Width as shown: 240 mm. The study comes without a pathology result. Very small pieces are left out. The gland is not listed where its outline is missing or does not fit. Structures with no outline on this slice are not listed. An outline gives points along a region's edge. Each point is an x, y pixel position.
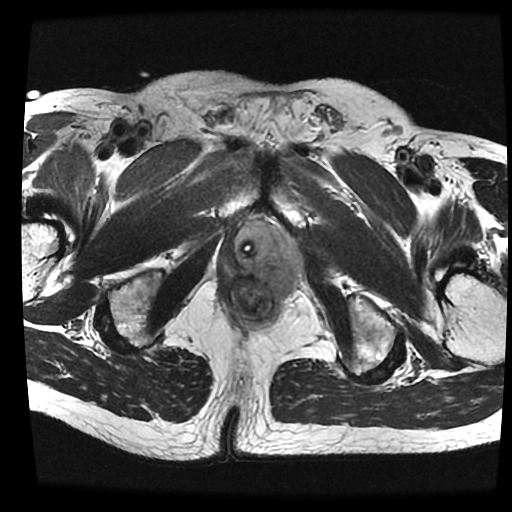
Findings: Prostate MRI, axial T2-weighted image. The slice passes through the prostate at the apex. The prostate gland is at outline (256, 212) (279, 216) (306, 251) (309, 279) (288, 306) (269, 302) (250, 278) (225, 273) (223, 248) (229, 234) (241, 218). The lesion is in the left posterior gland, at outline (270, 252) (284, 255) (293, 280) (292, 293) (283, 302) (275, 300) (260, 273) (260, 262). It measures 24 x 14 mm. It is mildly hypointense to the adjacent prostate tissue.